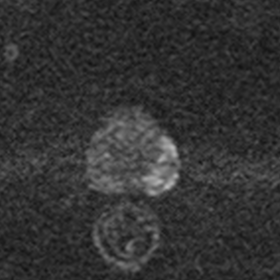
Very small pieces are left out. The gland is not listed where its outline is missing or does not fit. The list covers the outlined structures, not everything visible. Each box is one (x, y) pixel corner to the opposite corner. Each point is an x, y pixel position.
{"study": "Prostate MRI, high b-value DWI (b = 1500)", "prostate gland": "box (85, 106) to (183, 197)", "lesion": "left posterior gland; (162, 172); hyperintense to the adjacent tissue"}